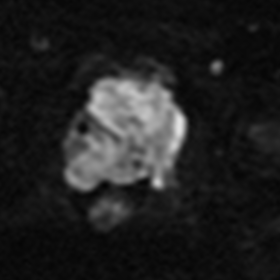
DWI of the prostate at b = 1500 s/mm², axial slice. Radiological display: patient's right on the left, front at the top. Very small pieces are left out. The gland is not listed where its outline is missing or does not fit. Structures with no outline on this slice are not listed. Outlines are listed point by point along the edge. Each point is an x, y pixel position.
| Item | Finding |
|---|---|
| Prostate gland | outline (99, 66) (165, 74) (183, 88) (193, 105) (196, 139) (187, 173) (176, 187) (116, 187) (100, 193) (73, 193) (60, 183) (57, 131) (77, 88) |
| Lesion | gland on both sides of the midline; outline (96, 78) (133, 78) (155, 84) (180, 109) (183, 147) (165, 180) (73, 183) (69, 179) (69, 144); about 70% of the gland's cross-section |